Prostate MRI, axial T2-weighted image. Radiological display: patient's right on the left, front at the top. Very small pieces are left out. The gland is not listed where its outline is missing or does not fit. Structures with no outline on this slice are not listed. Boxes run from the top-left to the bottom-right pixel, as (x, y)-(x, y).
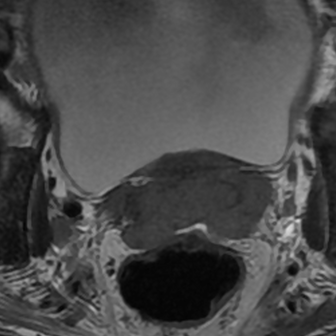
The lesion (prostate region, across the midline): box (112, 165)-(267, 250).